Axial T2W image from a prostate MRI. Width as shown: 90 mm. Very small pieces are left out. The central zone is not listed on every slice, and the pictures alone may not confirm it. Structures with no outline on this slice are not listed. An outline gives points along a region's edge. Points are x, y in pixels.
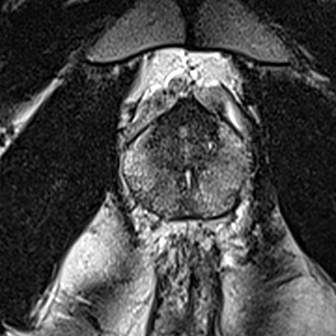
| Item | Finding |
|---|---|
| Peripheral zone | right outline 154,123 153,147 162,165 181,181 183,198 168,212 145,204 127,178 127,156 136,138; left outline 223,124 246,151 246,186 231,210 213,212 198,182 218,155 218,129 |
| Transition zone | outline 165,122 193,122 214,130 218,134 216,160 194,171 168,167 155,145 155,130 |
| Anterior fibromuscular stroma (AFMS) | outline 177,109 196,109 214,122 168,121 163,117 163,113 |
| Gland size | 32 x 29 mm (transverse x anteroposterior) |
| Peripheral zone signal | hyperintense to the transition zone |